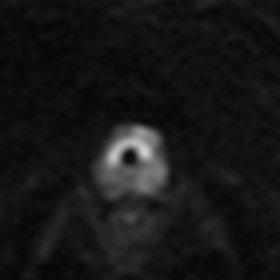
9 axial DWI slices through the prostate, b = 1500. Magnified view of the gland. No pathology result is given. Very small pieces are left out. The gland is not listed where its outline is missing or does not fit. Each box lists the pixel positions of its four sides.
Picture 1. Prostate gland: box left=83, top=114, right=174, bottom=209.
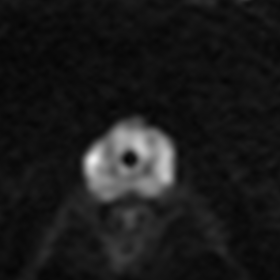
Picture 2. Prostate gland: box left=76, top=110, right=182, bottom=205. Lesion 1 (right side of the gland): box left=79, top=137, right=113, bottom=175. Lesion 2 lies in the left side of the gland: box left=144, top=133, right=174, bottom=182.
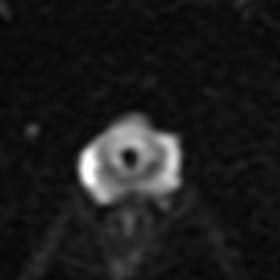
Picture 3. Position of the prostate gland: box left=64, top=107, right=193, bottom=213. Lesion 1 is in the right side of the gland, at box left=72, top=144, right=117, bottom=205.
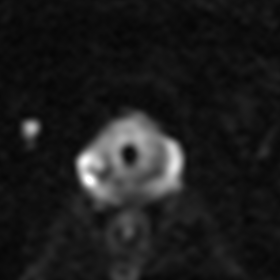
Picture 4. Prostate gland: box left=68, top=110, right=197, bottom=213. Lesion 1 is in the right side of the gland, at box left=76, top=141, right=106, bottom=201. Lesion 3 (left side of the gland): box left=140, top=129, right=189, bottom=201.
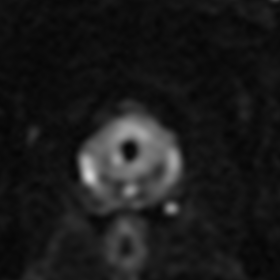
Picture 5. The prostate gland is at box left=57, top=91, right=189, bottom=216. Lesion 1 lies in the right side of the gland: box left=68, top=141, right=106, bottom=194.
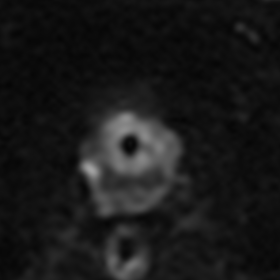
Picture 6. Lesion 1 lies in the prostate region, across the midline: box left=87, top=107, right=166, bottom=178.
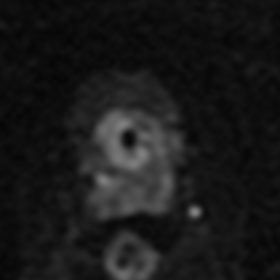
Picture 7. Lesion 1 is in the prostate region, across the midline, at box left=80, top=103, right=178, bottom=178.
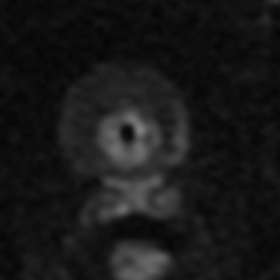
Picture 8. Lesion 1 is in the prostate region, across the midline, at box left=83, top=99, right=170, bottom=175.
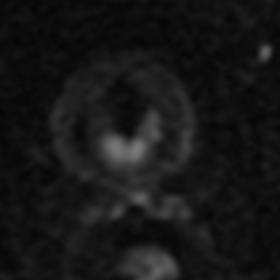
Picture 9. Lesion 1 is in the prostate region, across the midline, at box left=79, top=103, right=163, bottom=178.
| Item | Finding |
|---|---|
| Gland | largest cross-section on picture 5 |
| Lesion 1 | prostate region, across the midline; pictures 2 to 9 |
| Lesion 2 | left side of the gland; picture 2; hyperintense to the adjacent tissue |
| Lesion 3 | left side of the gland; picture 4; hyperintense to the adjacent tissue |